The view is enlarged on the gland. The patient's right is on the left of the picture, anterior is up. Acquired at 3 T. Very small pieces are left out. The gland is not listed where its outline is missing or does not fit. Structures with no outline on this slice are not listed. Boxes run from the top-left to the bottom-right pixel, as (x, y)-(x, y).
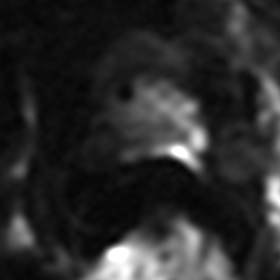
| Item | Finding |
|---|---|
| Study | DWI of the prostate at b = 1500 s/mm², axial slice |
| Prostate | box (137, 75)-(208, 168) |
| Lesion | left side of the gland; box (137, 75)-(208, 168); about 95% of the gland's cross-section |